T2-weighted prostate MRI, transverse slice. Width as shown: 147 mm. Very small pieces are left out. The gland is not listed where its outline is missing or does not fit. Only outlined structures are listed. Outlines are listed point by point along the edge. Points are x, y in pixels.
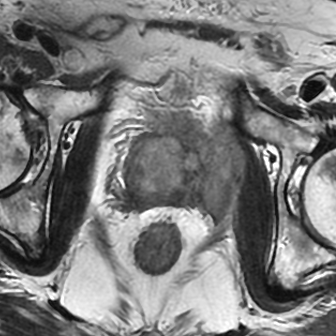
The prostate is at outline (168, 108) (189, 108) (208, 119) (214, 112) (229, 116) (250, 149) (248, 194) (227, 229) (207, 230) (190, 212) (133, 211) (118, 199) (114, 171) (129, 139). The periprostatic fat is at outline (121, 79) (158, 89) (163, 96) (173, 98) (184, 99) (222, 91) (232, 99) (234, 114) (215, 113) (208, 120) (204, 115) (188, 108) (163, 110) (151, 127) (138, 130) (121, 146) (112, 172) (114, 200) (110, 199) (86, 219) (87, 204) (96, 180) (98, 139) (110, 100) (110, 90) (114, 82). It is outlined anterior to the prostate, on both sides of the midline, more on the right. Anterior midline fat thickness: 4 mm. Fat-to-gland area ratio on this slice: about 0.4. The lesion (left side of the gland, crossing the midline): outline (179, 109) (205, 120) (209, 135) (216, 119) (227, 121) (245, 153) (246, 178) (220, 227) (212, 227) (198, 208) (169, 208) (159, 202) (181, 181) (183, 155) (177, 140) (157, 134) (157, 125). Size on this slice: 55 x 39 mm. It takes up about 50% of the gland's cross-section. It is mildly hypointense to the adjacent prostate tissue. On this slice the prostate is 61 mm wide and 54 mm front to back.